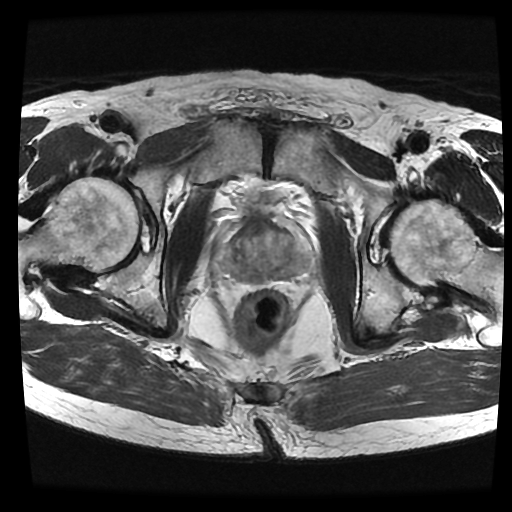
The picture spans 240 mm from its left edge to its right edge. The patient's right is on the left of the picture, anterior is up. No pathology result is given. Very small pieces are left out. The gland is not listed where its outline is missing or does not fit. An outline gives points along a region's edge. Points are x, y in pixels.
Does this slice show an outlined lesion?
No.
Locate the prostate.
Outline (256, 211) (291, 213) (307, 226) (317, 255) (308, 277) (251, 288) (222, 271) (214, 255) (216, 232) (227, 220).
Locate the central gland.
Outline (256, 219) (270, 219) (295, 237) (287, 262) (265, 274) (242, 270) (229, 253) (233, 234).
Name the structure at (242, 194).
The periprostatic adipose tissue.
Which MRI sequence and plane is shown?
T2-weighted prostate MRI, transverse slice.